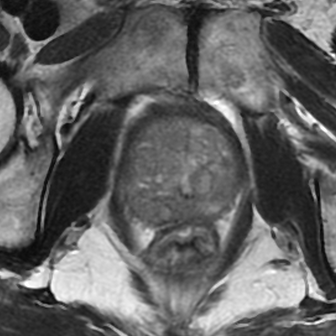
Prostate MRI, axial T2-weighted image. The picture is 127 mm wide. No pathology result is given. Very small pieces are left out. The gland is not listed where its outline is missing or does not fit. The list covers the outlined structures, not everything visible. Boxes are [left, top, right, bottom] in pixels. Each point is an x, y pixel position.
The prostate is at box [116, 102, 251, 234]. The central gland is at (186, 163). The periprostatic fat appears in 2 pieces: (146, 98); (218, 100). It is outlined anterior to the prostate. The lesion lies in the right posterior peripheral zone: (147, 211). It measures 25 x 9 mm.